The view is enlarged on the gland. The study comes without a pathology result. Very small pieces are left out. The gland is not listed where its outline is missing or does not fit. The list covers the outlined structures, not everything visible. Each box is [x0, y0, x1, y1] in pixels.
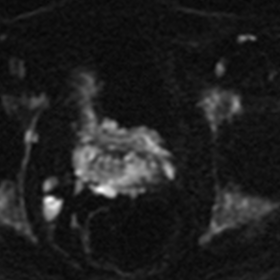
Findings: Axial diffusion-weighted MRI of the prostate (b = 1500 s/mm²). Prostate: box [70, 120, 178, 204]. The lesion is in the gland on both sides of the midline, at box [75, 130, 169, 197]. It occupies about 70% of the gland on this slice.